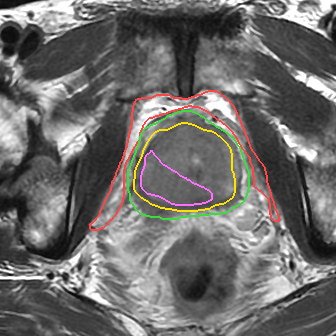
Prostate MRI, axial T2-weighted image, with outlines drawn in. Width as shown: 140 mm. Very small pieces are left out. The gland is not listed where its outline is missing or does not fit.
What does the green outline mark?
The prostate gland.
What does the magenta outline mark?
A lesion in the right posterior central gland, crossing the midline.
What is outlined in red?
The periprostatic fat.
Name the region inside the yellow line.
The central gland.
This slice is at the mid-gland.